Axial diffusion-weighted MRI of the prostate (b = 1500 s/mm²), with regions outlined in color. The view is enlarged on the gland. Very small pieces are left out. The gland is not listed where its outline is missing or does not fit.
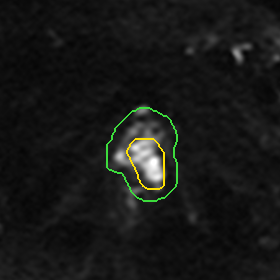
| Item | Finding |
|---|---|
| Green | prostate gland |
| Yellow | a lesion in the left side of the gland, crossing the midline |
The lesion is markedly hyperintense to the adjacent prostate tissue.